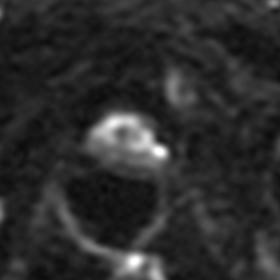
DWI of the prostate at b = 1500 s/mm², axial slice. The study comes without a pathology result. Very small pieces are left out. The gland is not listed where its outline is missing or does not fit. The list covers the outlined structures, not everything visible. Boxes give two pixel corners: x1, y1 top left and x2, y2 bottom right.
- Prostate: box x1=68 y1=100 x2=200 y2=196.
- The lesion lies in the left side of the gland: box x1=128 y1=120 x2=180 y2=180. It occupies about 25% of the gland on this slice. Relative to the tissue around it, it is markedly hyperintense.